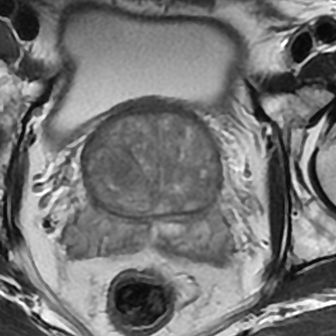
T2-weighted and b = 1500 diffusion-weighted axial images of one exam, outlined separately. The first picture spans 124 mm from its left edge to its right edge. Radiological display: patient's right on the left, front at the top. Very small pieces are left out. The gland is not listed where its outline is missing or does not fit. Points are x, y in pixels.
T2: lesion at (121, 173).
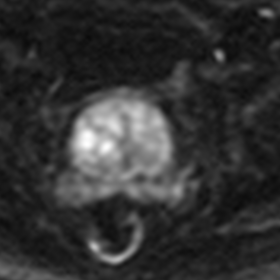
DWI: lesion at (91, 141).
The lesion outlined on T2 is in the right posterior gland and measures 17 x 14 mm. The lesion outlined on DWI is in the right side of the gland. It is hyperintense on DWI.